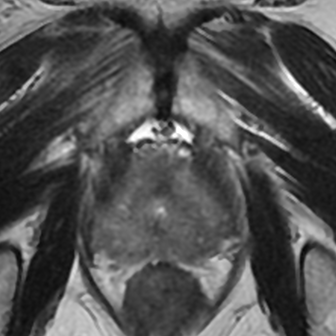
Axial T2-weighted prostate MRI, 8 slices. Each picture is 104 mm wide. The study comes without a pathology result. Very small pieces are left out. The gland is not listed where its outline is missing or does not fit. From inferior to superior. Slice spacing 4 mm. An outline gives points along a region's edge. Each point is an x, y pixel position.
Picture 1, apex. The periprostatic adipose tissue is at outline (154, 113) (167, 113) (184, 122) (189, 128) (188, 140) (181, 144) (143, 141) (126, 145) (120, 142) (121, 129) (130, 119).
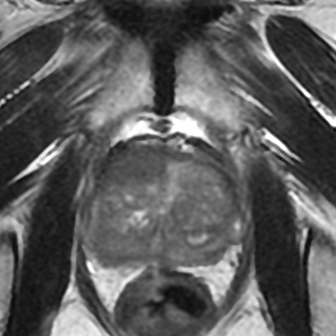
Picture 2, mid-gland. The periprostatic adipose tissue is at outline (176, 106) (191, 106) (197, 109) (206, 118) (223, 152) (207, 147) (190, 136) (170, 138) (139, 136) (109, 148) (99, 148) (102, 137) (124, 112) (147, 109) (159, 114). Lesion 1 is in the right anterior central gland, at outline (137, 147) (162, 154) (169, 162) (167, 175) (145, 187) (111, 187) (107, 169) (114, 157). Lesion 2 is in the right posterior peripheral zone, at outline (96, 230) (132, 245) (136, 256) (124, 265) (102, 268) (88, 246) (88, 235).
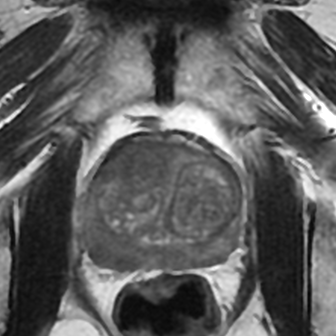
Picture 3, mid-gland. The periprostatic adipose tissue is at outline (179, 98) (189, 98) (205, 104) (233, 118) (253, 164) (253, 193) (247, 195) (244, 175) (241, 174) (238, 165) (229, 156) (207, 144) (188, 136) (170, 135) (166, 132) (153, 132) (155, 135) (161, 136) (149, 136) (146, 132) (131, 132) (115, 139) (99, 155) (79, 202) (79, 216) (73, 221) (70, 210) (73, 168) (82, 145) (90, 133) (107, 117) (127, 106) (152, 101) (162, 106). Lesion 1 lies in the right anterior central gland: outline (147, 140) (168, 142) (174, 157) (156, 183) (137, 187) (118, 175) (116, 163) (131, 145). Lesion 2 is in the right posterior peripheral zone, at outline (91, 236) (103, 236) (122, 247) (138, 251) (144, 256) (144, 264) (133, 271) (108, 271) (102, 268) (91, 257).
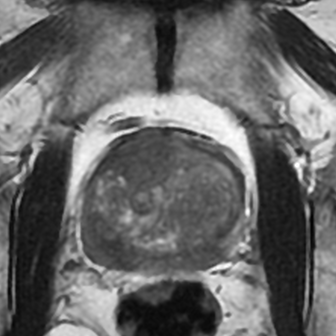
Picture 4, mid-gland. Position of the periprostatic adipose tissue: outline (166, 89) (219, 95) (236, 110) (259, 167) (261, 236) (256, 254) (248, 257) (254, 240) (253, 202) (241, 163) (198, 129) (158, 122) (125, 132) (97, 157) (80, 204) (79, 235) (83, 257) (83, 266) (79, 266) (65, 252) (64, 221) (65, 197) (79, 127) (101, 104) (118, 94) (157, 94). Lesion 1 (right anterior central gland): outline (146, 135) (172, 140) (174, 167) (161, 185) (129, 192) (111, 172) (113, 159). Lesion 2 (right posterior peripheral zone): outline (87, 215) (95, 215) (122, 246) (140, 253) (144, 257) (142, 265) (131, 271) (117, 271) (91, 260) (83, 243) (83, 223).
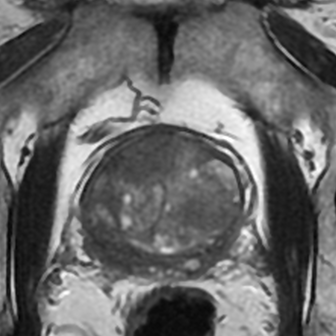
Picture 5, mid-gland. Position of the periprostatic adipose tissue: outline (192, 76) (231, 89) (256, 121) (268, 168) (273, 249) (258, 259) (233, 261) (253, 215) (251, 185) (235, 148) (183, 122) (156, 122) (124, 130) (104, 142) (77, 181) (71, 202) (73, 221) (91, 270) (54, 262) (50, 253) (59, 161) (65, 135) (81, 107) (97, 89) (125, 77) (172, 83). Lesion 1 lies in the right anterior central gland, crossing the midline: outline (152, 135) (171, 141) (175, 168) (163, 184) (143, 189) (122, 178) (120, 156). Lesion 2 lies in the right posterior peripheral zone: outline (98, 217) (139, 258) (134, 269) (111, 266) (92, 253) (85, 226).
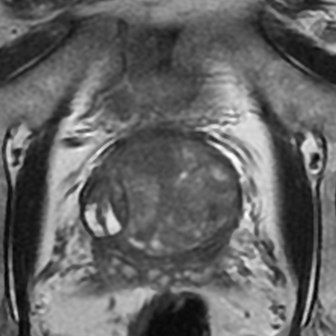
Picture 6, mid-gland. Lesion 1 is in the right anterior central gland, crossing the midline, at outline (142, 140) (172, 142) (183, 153) (179, 171) (156, 181) (126, 165) (122, 154).
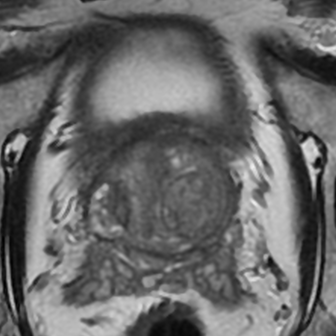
Picture 7, base. Prostate: outline (155, 131) (177, 131) (223, 155) (237, 220) (206, 255) (129, 265) (92, 235) (86, 197) (107, 158).
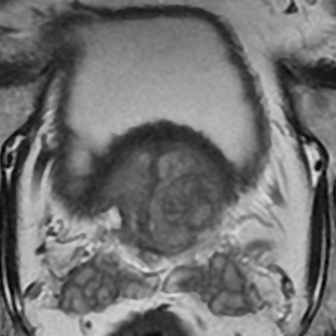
Picture 8, base. Prostate: outline (150, 132) (208, 149) (234, 181) (225, 229) (184, 258) (135, 252) (98, 221) (104, 170).
{"gland": "54 x 49 mm (transverse x anteroposterior) at its widest", "lesion 1": "right anterior central gland, mid-gland; pictures 2 to 6, largest on picture 4 (20 x 16 mm), about 3.9 mL; mildly hypointense to the adjacent tissue on picture 4", "lesion 2": "right posterior peripheral zone, mid-gland; pictures 2 to 5, largest on picture 4 (23 x 11 mm), about 2.2 mL; hypointense to the adjacent tissue on picture 4", "periprostatic adipose tissue": "about 13 mL outlined, 0.2 times the gland's volume"}